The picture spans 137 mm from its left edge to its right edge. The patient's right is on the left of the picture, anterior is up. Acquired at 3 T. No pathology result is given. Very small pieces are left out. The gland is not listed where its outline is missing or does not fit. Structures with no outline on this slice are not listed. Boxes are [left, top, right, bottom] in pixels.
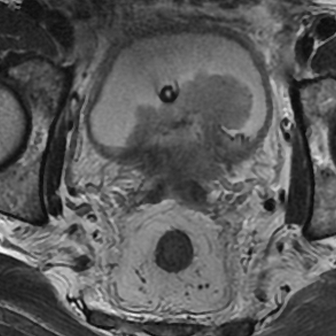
- Axial T2-weighted MRI of the prostate.
- The lesion (prostate region, mostly left of the midline, in 2 parts on this slice): box [141, 112, 249, 177]; box [171, 176, 210, 213].